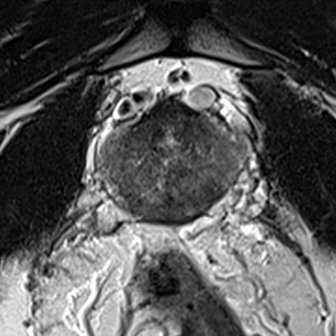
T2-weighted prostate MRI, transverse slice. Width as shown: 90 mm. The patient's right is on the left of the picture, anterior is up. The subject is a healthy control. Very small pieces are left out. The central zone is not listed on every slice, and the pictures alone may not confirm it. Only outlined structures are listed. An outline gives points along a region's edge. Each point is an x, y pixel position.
{"peripheral zone (PZ)": "right outline 147,121 150,126 142,151 146,160 166,176 167,192 157,202 132,210 116,185 111,146 121,133; left outline 198,115 208,114 225,129 240,163 238,178 211,205 177,185 189,164 205,152 207,133", "transition zone (TZ)": "outline 167,114 207,129 207,153 176,172 156,170 143,155 151,124", "anterior fibromuscular stroma": "outline 170,105 194,111 197,115 196,120 187,120 177,115 168,115 157,122 152,122 149,117"}